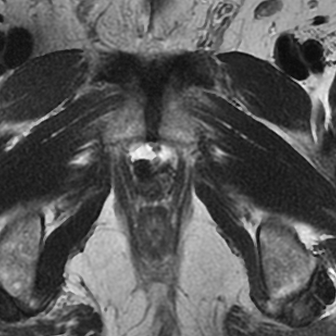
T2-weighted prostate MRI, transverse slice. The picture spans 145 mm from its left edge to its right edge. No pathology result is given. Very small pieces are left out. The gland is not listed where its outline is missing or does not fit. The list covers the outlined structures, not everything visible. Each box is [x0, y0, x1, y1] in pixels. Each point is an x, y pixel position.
This slice is at the apex. Prostate: box [128, 155, 176, 205]. The periprostatic adipose tissue is at (141, 144). It is outlined anterior to the prostate. The lesion (right anterior gland): box [133, 157, 154, 183]. It measures 12 x 9 mm. Relative to the tissue around it, it is markedly hypointense.